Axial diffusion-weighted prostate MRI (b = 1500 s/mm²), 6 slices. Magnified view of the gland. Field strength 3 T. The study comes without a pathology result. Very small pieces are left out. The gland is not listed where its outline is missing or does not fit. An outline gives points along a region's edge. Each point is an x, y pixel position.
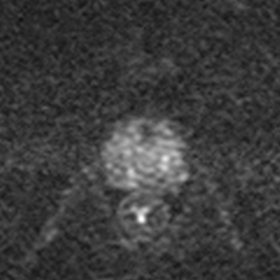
Picture 1. The prostate gland is at outline 138,111 172,114 186,121 198,138 200,174 179,195 124,200 98,174 95,157 107,130 107,121.
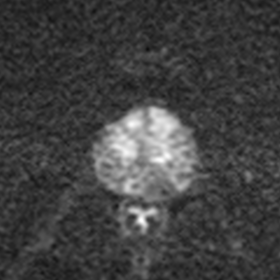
Picture 2. Prostate gland: outline 137,100 176,102 198,124 198,175 177,204 143,205 126,200 109,190 93,167 90,157 93,140. The lesion lies in the right posterior gland, crossing the midline: outline 110,158 137,158 156,163 170,177 172,188 143,193 121,190 107,176.
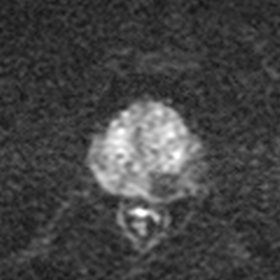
Picture 3. Position of the prostate gland: outline 131,97 166,97 205,138 200,168 207,177 207,188 176,214 131,214 100,202 84,190 74,162 74,147 79,137 103,104. The lesion is in the right side of the gland, at outline 110,118 120,118 135,129 142,143 144,168 160,184 158,204 110,198 95,185 86,164 86,142 100,123.
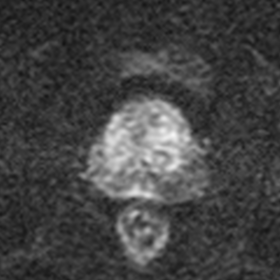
Picture 4. The prostate gland is at outline 126,95 169,97 189,112 209,149 214,177 214,188 210,192 195,202 162,198 105,200 81,180 84,160 107,114.
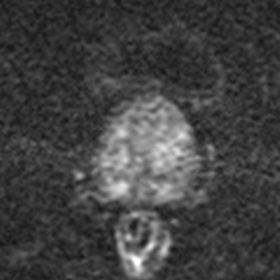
Picture 5. The prostate gland is at outline 137,93 169,97 193,121 209,151 214,181 205,199 191,211 166,214 147,207 100,209 81,185 81,161 88,140 114,109 119,109.
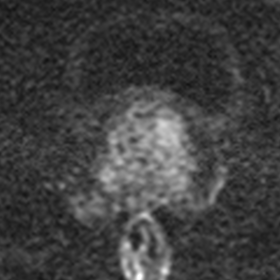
Picture 6. The prostate gland is at outline 136,97 164,97 176,102 207,135 209,176 205,187 188,204 119,213 98,190 95,152 118,119 119,107.
{"lesion": "right side of the gland, crossing the midline; pictures 2 to 3, largest on picture 3"}